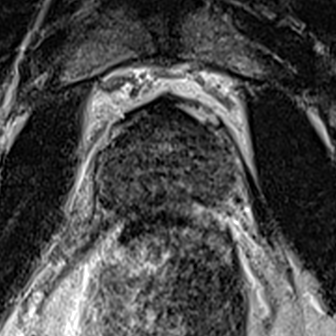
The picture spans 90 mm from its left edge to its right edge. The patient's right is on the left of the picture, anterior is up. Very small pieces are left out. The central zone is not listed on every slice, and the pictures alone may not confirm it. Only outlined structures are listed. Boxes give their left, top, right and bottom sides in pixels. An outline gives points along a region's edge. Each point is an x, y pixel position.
- Axial T2W image from a prostate MRI.
- Peripheral zone (PZ): right part box left=100, top=128, right=145, bottom=210; left part box left=191, top=125, right=231, bottom=206.
- Position of the transition zone: box left=141, top=116, right=201, bottom=176.
- Position of the central zone (CZ): box left=147, top=178, right=195, bottom=206.
- Anterior fibromuscular stroma: outline (162, 107) (176, 107) (184, 113) (191, 115) (197, 123) (190, 124) (177, 115) (155, 115) (150, 120) (142, 120) (145, 113) (150, 113).
- About 30% of the gland's area here is transition zone.